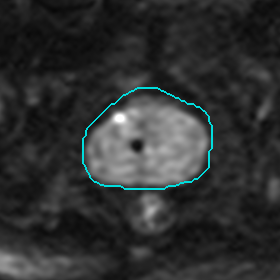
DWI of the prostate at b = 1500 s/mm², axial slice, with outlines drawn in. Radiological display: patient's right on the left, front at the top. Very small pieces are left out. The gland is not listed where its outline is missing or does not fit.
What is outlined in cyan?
The prostate.